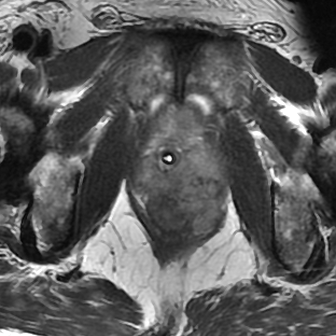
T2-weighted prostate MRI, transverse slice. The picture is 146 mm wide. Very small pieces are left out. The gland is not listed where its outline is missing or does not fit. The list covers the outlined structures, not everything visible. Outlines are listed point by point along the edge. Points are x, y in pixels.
Findings: This slice is at the apex. The prostate is at outline 171,108 197,115 230,171 229,224 208,243 186,236 168,197 160,195 144,206 128,185 145,130. The periprostatic fat appears in 2 pieces: outline 166,93 174,95 174,99 154,115 154,120 149,120 146,116 146,100; outline 189,91 210,97 213,112 203,115 199,108 187,103 186,95. It lies anterior to the gland. The lesion (left posterior gland, crossing the midline): outline 145,161 164,174 184,179 213,179 221,185 223,210 205,235 195,230 187,207 170,188 163,187 150,193 142,186 137,170. It measures 42 x 23 mm. It takes up about 30% of the gland's cross-section. The gland measures 44 mm transverse by 58 mm anteroposterior on this slice.